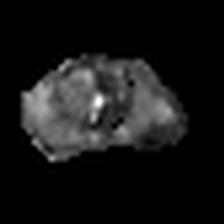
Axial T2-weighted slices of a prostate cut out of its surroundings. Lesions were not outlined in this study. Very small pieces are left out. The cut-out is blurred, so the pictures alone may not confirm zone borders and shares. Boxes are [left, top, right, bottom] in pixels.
Picture 1. Central gland: box [54, 54, 134, 129].
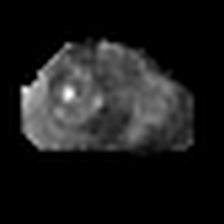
Picture 2. Position of the central gland: box [48, 38, 150, 129].
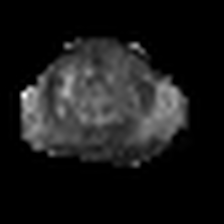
Picture 3. The central gland is at box [48, 38, 156, 129].
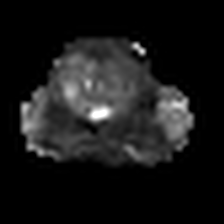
Picture 4. Central gland: box [48, 38, 156, 134].
- About 45% of the outlined gland is central gland.